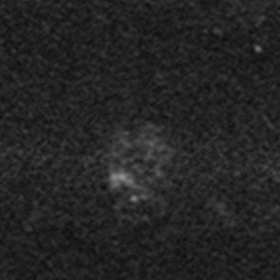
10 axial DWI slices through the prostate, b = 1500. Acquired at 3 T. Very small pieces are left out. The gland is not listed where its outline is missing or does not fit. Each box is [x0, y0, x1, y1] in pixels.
Picture 1. Position of the prostate gland: box [98, 117, 180, 208]. The lesion (right posterior gland, crossing the midline): box [103, 168, 151, 196].
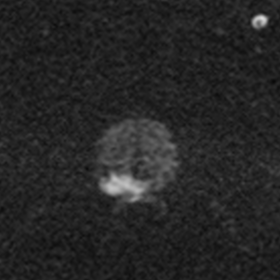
Picture 2. Prostate gland: box [90, 117, 182, 208]. The lesion (right posterior gland, crossing the midline): box [94, 164, 165, 202].
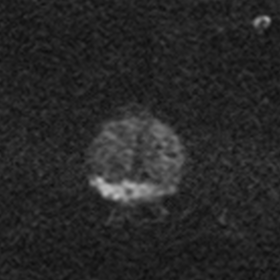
Picture 3. Prostate gland: box [80, 109, 198, 213]. The lesion (posterior gland on both sides of the midline): box [90, 172, 181, 202].
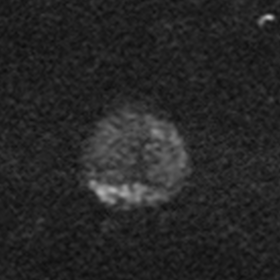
Picture 4. Position of the prostate gland: box [74, 101, 196, 219]. The lesion (posterior gland on both sides of the midline): box [87, 178, 178, 208].
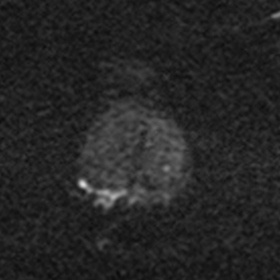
Picture 5. Prostate gland: box [64, 85, 196, 219]. The lesion is in the right posterior gland, at box [74, 176, 129, 211].
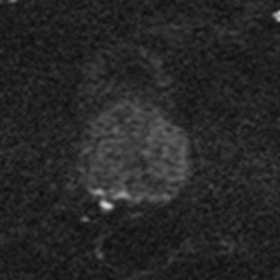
Picture 6. Prostate gland: box [62, 93, 188, 225]. The lesion (right posterior gland, crossing the midline): box [82, 186, 141, 213].
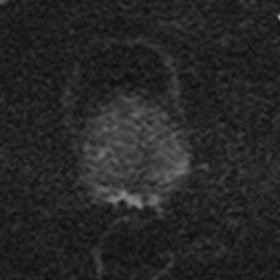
Picture 7. Position of the prostate gland: box [78, 85, 192, 215]. The lesion is in the right posterior gland, crossing the midline, at box [96, 174, 147, 202].
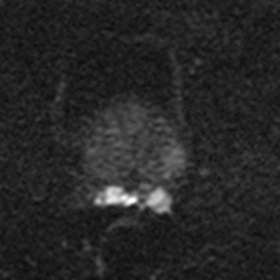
Picture 8. Position of the prostate gland: box [86, 101, 184, 225]. The lesion is in the prostate region, across the midline, at box [90, 172, 184, 225].
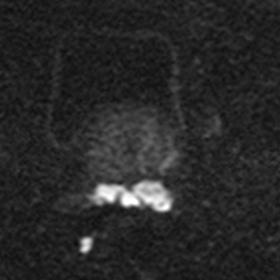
Picture 9. Position of the prostate gland: box [70, 105, 180, 221]. The lesion (prostate region, across the midline): box [70, 172, 180, 221].
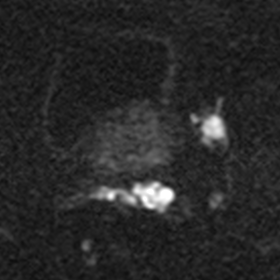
Picture 10. Position of the prostate gland: box [74, 103, 178, 217]. The lesion (prostate region, across the midline): box [74, 172, 178, 217].
The prostate has its largest area on picture 5. The lesion is in the prostate region, across the midline, on pictures 1 to 10; markedly hyperintense to the adjacent tissue on picture 9.